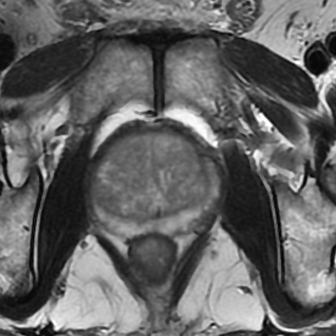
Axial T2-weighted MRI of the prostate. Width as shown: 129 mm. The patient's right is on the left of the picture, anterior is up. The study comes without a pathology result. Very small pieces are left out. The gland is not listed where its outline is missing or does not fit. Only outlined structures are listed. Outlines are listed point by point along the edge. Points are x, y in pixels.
The prostate is at outline (140, 123) (188, 130) (219, 157) (218, 203) (207, 222) (184, 237) (124, 241) (103, 231) (90, 211) (87, 182) (95, 156). Position of the central gland: outline (146, 127) (189, 139) (201, 156) (209, 188) (178, 219) (123, 226) (95, 197) (95, 170) (116, 140). The periprostatic fat is at outline (171, 97) (201, 106) (217, 128) (220, 147) (168, 125) (141, 124) (118, 136) (82, 165) (85, 141) (99, 119) (115, 105) (133, 100) (156, 105). It is outlined anterior to and on both sides of the prostate. In the midline the fat in front of the gland is 8 mm thick. Its area is about 0.3 times that of the gland on this slice. This slice has no outlined lesion.